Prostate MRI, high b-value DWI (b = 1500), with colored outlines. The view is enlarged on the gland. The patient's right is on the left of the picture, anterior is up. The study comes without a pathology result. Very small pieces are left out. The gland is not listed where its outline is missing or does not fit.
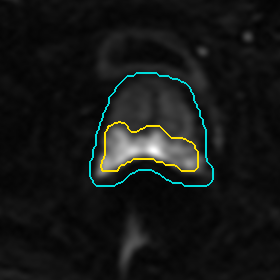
- Outlined in cyan: the prostate.
- The yellow line outlines a lesion in the prostate region, across the midline.
Relative to the tissue around it, the lesion is markedly hyperintense.